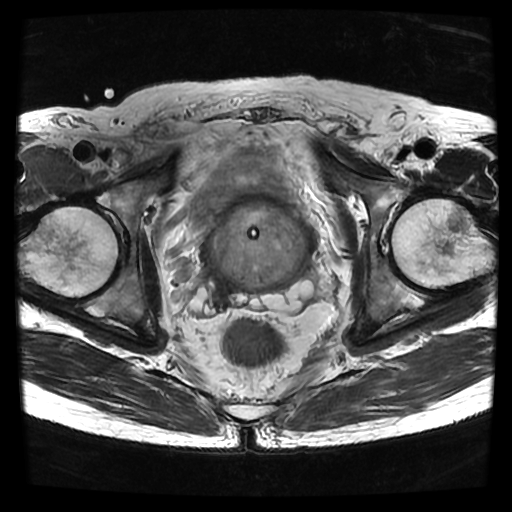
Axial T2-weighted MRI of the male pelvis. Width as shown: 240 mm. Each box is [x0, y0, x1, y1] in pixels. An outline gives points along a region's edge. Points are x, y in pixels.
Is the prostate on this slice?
Yes.
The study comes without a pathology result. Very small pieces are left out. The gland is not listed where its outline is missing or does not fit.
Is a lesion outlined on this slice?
Yes, one.
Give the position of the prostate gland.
(258, 245).
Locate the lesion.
(220, 301).
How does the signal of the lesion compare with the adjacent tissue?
Hypointense.
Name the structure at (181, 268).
The periprostatic fat.
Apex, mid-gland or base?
Mid-gland.
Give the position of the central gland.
(257, 245).